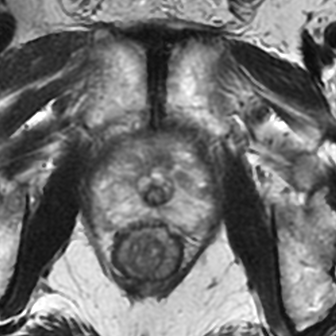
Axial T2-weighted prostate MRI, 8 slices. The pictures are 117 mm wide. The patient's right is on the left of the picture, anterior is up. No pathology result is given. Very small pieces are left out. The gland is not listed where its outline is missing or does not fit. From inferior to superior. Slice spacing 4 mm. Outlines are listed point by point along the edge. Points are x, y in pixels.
Picture 1, apex. The prostate is at outline 155,126 189,133 204,150 222,191 218,222 199,233 145,228 102,234 84,203 88,164 116,139.
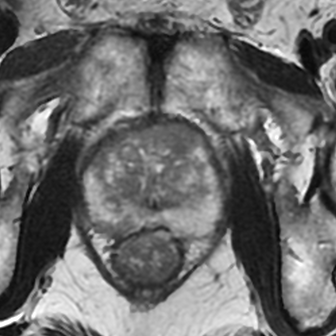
Picture 2, mid-gland. The prostate is at outline 141,103 197,104 227,128 239,165 239,209 223,233 195,243 157,230 104,241 79,223 71,167 83,131 105,112. Lesion 1 (left anterior central gland): outline 164,125 196,129 205,146 189,155 172,154 160,144.
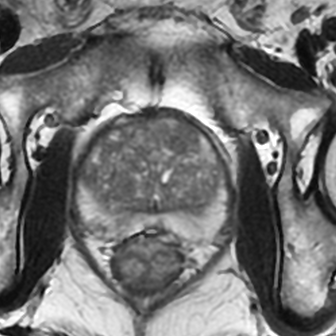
Picture 3, mid-gland. Prostate: outline 152,107 176,108 207,123 235,175 233,224 211,247 156,232 101,241 77,221 72,173 87,138 104,119. Lesion 1 lies in the left anterior central gland: outline 175,124 193,127 200,134 201,147 196,155 178,157 165,149 161,130.
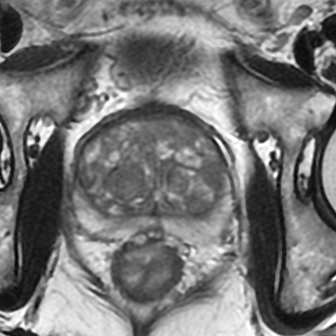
Picture 4, mid-gland. The prostate is at outline 150,106 204,118 224,139 241,209 232,240 192,245 152,235 101,241 76,223 69,179 83,136 115,115. Lesion 1 (left anterior central gland): outline 161,119 173,119 191,126 200,131 204,139 199,146 187,149 161,146 153,136 153,128.
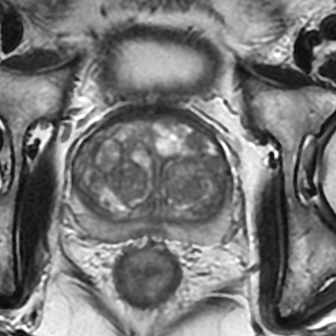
Picture 5, mid-gland. Prostate: outline 136,106 180,108 220,132 239,199 239,226 227,244 100,245 76,231 65,205 71,159 102,120.
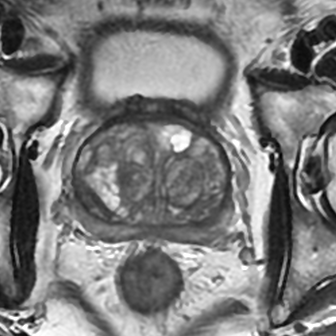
Picture 6, mid-gland. Prostate: outline 152,98 196,107 236,138 235,219 219,247 101,243 65,205 64,149 77,127 126,100.
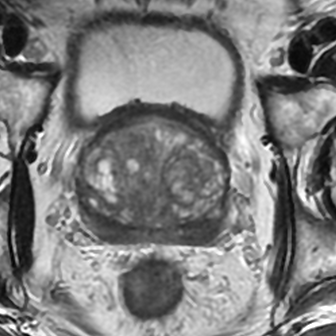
Picture 7, base. The prostate is at outline 142,101 200,113 232,151 236,199 219,244 116,253 88,244 76,231 75,150.
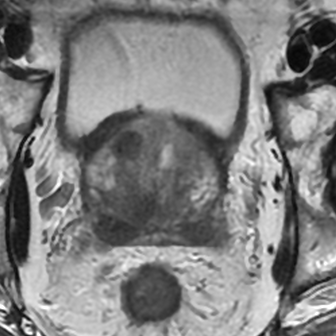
Picture 8, base. Position of the prostate: outline 134,106 189,114 227,140 231,187 222,244 124,249 91,233 80,203 79,139 99,119. Lesion 2 is in the right anterior central gland, at outline 124,130 143,132 140,158 116,162 109,152 109,143.
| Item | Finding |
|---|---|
| Gland | 60 x 52 x 32 mm (transverse x anteroposterior x craniocaudal), about 71 mL |
| Lesion 1 | left anterior central gland, mid-gland; pictures 2 to 4, about 1.5 mL |
| Lesion 2 | right anterior central gland, base; picture 8 (14 x 11 mm), about 0.4 mL; hypointense to the adjacent tissue |
| Periprostatic adipose tissue | about 5.6 mL outlined, 0.1 times the gland's volume |